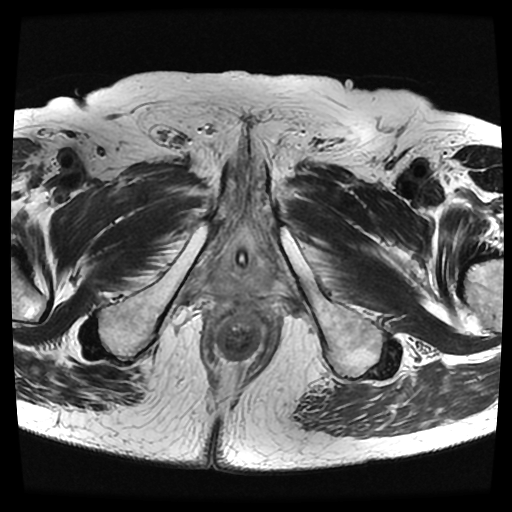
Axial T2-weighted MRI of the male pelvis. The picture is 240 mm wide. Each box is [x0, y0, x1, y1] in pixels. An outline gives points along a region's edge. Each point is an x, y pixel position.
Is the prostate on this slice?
No. The slice lies below the apex of the gland.